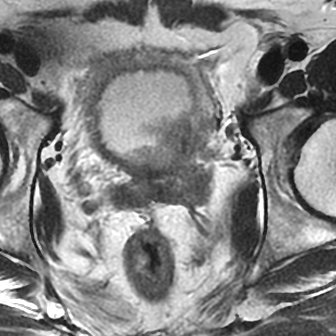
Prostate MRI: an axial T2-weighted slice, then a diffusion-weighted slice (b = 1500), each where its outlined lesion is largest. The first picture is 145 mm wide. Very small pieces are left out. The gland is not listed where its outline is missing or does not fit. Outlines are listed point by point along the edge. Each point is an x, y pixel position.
T2: lesion at outline 204,114 213,115 219,125 217,138 208,146 215,153 212,164 217,168 217,188 210,204 200,210 124,212 115,208 110,193 132,165 160,164 166,159 163,142 166,129.
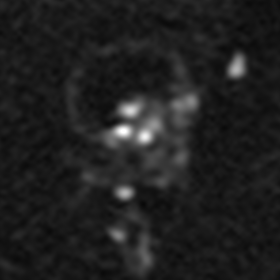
DWI: lesion at outline 177,79 198,80 212,99 212,118 188,181 172,199 145,196 132,214 104,214 87,205 73,181 84,155 118,160 133,172 140,152 133,142 113,140 108,127 126,121 113,118 108,104 121,95 142,95 147,113 141,120 150,123 154,138 161,140 164,135 153,116 153,97.
The lesion outlined on T2 is in the prostate region, mostly left of the midline and measures 58 x 36 mm. The lesion outlined on DWI is in the gland on both sides of the midline.